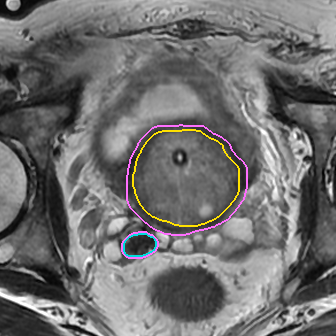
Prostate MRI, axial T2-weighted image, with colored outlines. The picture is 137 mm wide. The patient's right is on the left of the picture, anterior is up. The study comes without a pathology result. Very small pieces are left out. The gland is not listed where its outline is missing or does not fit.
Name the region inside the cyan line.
A lesion in the right posterior gland.
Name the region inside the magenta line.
The prostate gland.
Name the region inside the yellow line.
The central gland.
About 75% of the gland's area here is central gland.